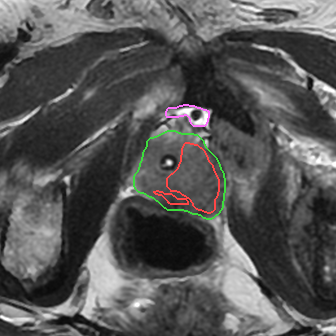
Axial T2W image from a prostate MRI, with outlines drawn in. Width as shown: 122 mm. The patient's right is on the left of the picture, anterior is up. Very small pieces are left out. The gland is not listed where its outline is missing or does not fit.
Outlines: Magenta: the periprostatic fat. Outlined in green: the prostate gland. The red line outlines a lesion in the left side of the gland, crossing the midline.
Level: apex. The gland measures 32 mm transverse by 31 mm anteroposterior on this slice.